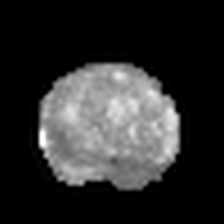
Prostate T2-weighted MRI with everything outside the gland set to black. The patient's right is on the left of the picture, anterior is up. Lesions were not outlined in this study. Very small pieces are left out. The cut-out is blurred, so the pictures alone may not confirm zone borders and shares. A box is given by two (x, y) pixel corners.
Picture 1. The central gland is at box (39, 63)-(166, 167).
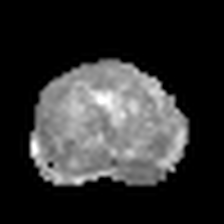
Picture 2. Position of the central gland: box (35, 59)-(180, 172).
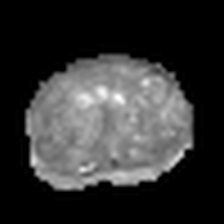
Picture 3. The central gland is at box (26, 54)-(193, 177).
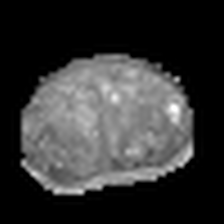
Picture 4. Position of the central gland: box (21, 54)-(193, 181).
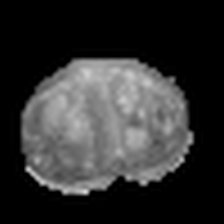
Picture 5. Position of the central gland: box (21, 59)-(189, 181).
- About 85% of the outlined gland is central gland.
- The peripheral zone accounts for about 15% of the outlined gland volume.